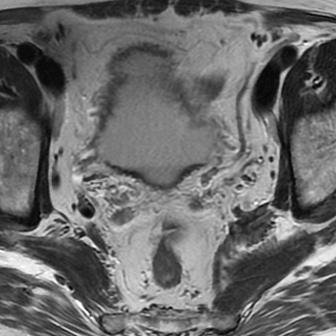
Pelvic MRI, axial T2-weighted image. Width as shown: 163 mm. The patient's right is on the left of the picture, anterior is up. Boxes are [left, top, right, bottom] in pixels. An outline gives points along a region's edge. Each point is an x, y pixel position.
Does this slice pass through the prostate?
The prostate is not on this slice. The slice is superior to the prostate base.